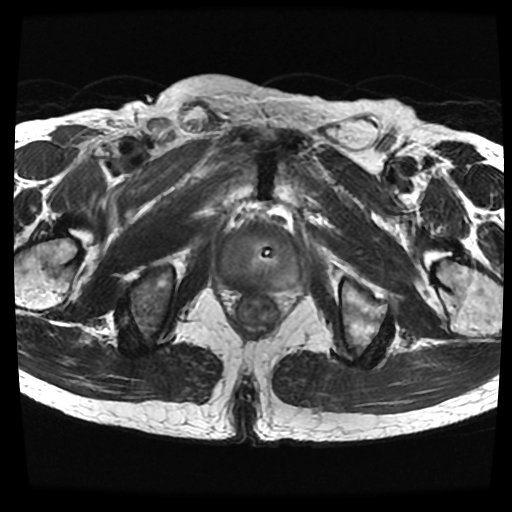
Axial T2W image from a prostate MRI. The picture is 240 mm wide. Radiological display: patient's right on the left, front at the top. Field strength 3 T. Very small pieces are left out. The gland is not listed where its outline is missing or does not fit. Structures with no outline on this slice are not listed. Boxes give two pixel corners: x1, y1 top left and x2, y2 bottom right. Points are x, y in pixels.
This slice is at the mid-gland. Position of the prostate gland: box x1=215 y1=221 x2=305 y2=293. Position of the periprostatic fat: (264, 205). It lies anterior to the gland. Fat-to-gland area ratio on this slice: about 0.3. No lesion is outlined on this slice. On this slice the prostate is 42 mm wide and 34 mm front to back.